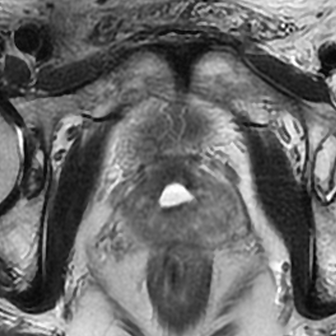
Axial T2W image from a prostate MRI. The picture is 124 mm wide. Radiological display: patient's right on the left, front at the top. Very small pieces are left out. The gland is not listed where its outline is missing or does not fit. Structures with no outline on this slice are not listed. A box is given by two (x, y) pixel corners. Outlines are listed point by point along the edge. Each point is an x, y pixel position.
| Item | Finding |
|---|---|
| Level | mid-gland |
| Prostate gland | box (124, 154)-(252, 251) |
| Central gland | box (135, 160)-(236, 238) |
| Periprostatic fat | outline (160, 94) (206, 98) (239, 123) (256, 154) (266, 208) (288, 251) (283, 269) (270, 270) (238, 188) (197, 159) (167, 153) (131, 171) (115, 215) (91, 251) (88, 271) (73, 274) (74, 238) (103, 151) (119, 123); anterior to and on both sides of the gland; 1.4 times the gland's area |
| Lesion | right anterior central gland; box (140, 164)-(186, 197); 18 x 10 mm; hypointense to the adjacent tissue |
| Central gland share | about 60% of the gland's area |